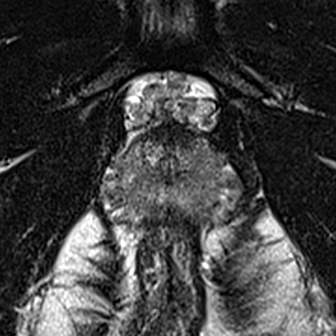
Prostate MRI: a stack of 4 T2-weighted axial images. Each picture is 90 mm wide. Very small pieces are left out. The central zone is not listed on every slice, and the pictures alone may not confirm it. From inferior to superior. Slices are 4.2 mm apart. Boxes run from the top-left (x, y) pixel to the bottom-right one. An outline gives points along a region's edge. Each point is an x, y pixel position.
Picture 1. Peripheral zone: box (117, 139) to (223, 223).
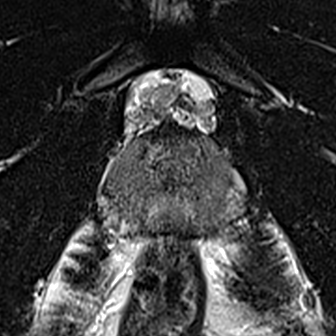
Picture 2. Peripheral zone: right part box (115, 137) to (165, 219); left part box (187, 136) to (230, 231).
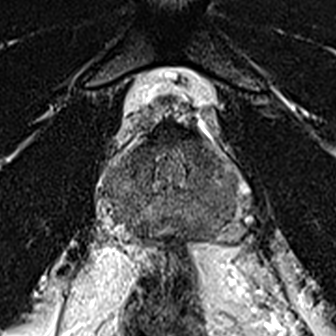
Picture 3. Peripheral zone: right part outline 130,151 137,151 133,174 143,194 166,204 156,226 140,235 124,228 107,195 109,173; left part outline 208,151 226,163 238,192 238,210 215,236 182,210 210,179.
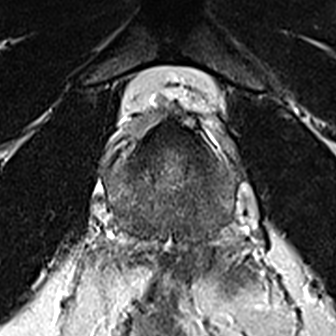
Picture 4. Central zone (CZ): box (145, 216) to (209, 242).
- At its widest (picture 3) the gland measures 35 mm transverse by 31 mm anteroposterior.
- The transition zone accounts for about 25% of the outlined gland volume.
- The peripheral zone accounts for about 55% of the outlined gland volume.